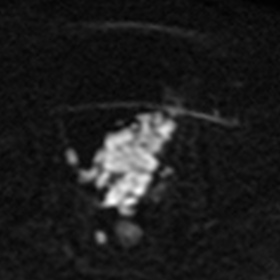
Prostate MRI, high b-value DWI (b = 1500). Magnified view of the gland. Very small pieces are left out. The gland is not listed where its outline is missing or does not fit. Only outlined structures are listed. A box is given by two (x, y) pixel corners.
The lesion (prostate region, across the midline): box (89, 118)-(183, 213).